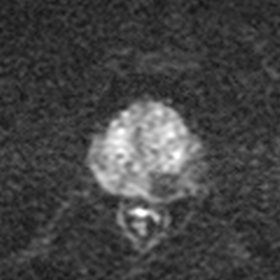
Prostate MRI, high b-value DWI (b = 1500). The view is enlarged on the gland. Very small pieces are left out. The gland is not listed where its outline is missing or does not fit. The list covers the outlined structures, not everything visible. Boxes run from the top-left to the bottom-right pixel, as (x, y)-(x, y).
The prostate gland is at box (74, 97)-(207, 214). The lesion lies in the right side of the gland: box (86, 118)-(160, 205). It takes up about 35% of the gland's cross-section.